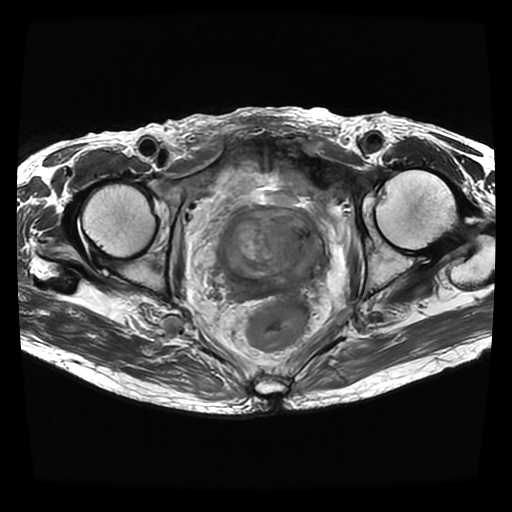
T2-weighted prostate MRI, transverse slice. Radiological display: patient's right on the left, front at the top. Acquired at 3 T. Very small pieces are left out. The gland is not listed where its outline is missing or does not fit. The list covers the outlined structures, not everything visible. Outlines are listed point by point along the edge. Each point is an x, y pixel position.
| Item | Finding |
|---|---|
| Level | mid-gland |
| Prostate gland | outline 259,207 282,208 311,220 325,240 330,268 316,282 295,291 229,296 217,266 219,238 237,215 |
| Periprostatic fat | outline 222,173 297,181 333,202 344,231 344,262 351,277 346,311 326,322 332,261 324,231 310,217 274,203 244,203 224,221 214,244 221,290 217,326 191,308 186,231 200,199; anterior to and on both sides of the gland; 1.1 times the gland's area |
| Lesion | left side of the gland; outline 277,215 305,220 324,244 321,268 304,283 288,282 272,268 260,221; about 40% of the gland's cross-section; mildly hypointense to the adjacent tissue |